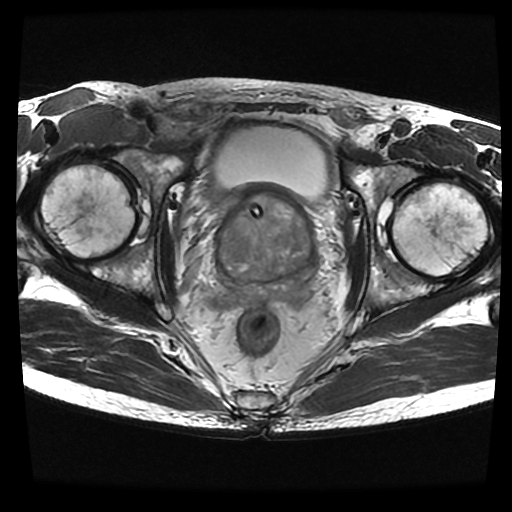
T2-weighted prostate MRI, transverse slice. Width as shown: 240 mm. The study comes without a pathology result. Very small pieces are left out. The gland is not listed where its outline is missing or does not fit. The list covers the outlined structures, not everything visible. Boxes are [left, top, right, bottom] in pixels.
{"level": "base", "prostate gland": "box [211, 188, 320, 292]", "central gland": "box [217, 191, 315, 282]", "lesion": "right posterior central gland; box [230, 236, 254, 263]; 14 x 11 mm; mildly hypointense to the adjacent tissue"}